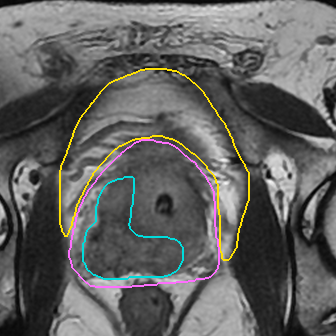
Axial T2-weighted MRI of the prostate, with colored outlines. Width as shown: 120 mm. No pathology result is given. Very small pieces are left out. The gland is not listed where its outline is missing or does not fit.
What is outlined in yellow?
The periprostatic fat.
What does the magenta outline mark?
The prostate gland.
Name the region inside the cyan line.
A lesion in the prostate region, mostly right of the midline.